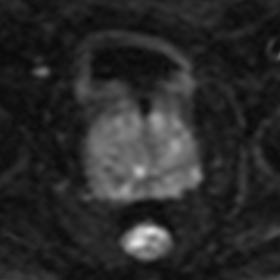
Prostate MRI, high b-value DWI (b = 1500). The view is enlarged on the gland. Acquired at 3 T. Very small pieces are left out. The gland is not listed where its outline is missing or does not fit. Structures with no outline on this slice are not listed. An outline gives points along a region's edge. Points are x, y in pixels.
- Position of the prostate gland: outline (113, 94) (176, 103) (202, 126) (208, 138) (208, 174) (192, 199) (162, 209) (124, 209) (103, 205) (84, 189) (78, 177) (78, 138) (88, 115).
- No lesion is outlined on this slice.